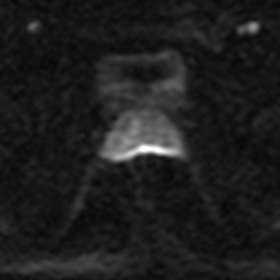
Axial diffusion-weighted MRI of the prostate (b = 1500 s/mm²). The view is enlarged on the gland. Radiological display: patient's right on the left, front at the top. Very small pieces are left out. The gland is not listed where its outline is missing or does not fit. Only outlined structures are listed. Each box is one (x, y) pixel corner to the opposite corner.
- The prostate is at box (97, 110) to (189, 164).
- No lesion is outlined on this slice.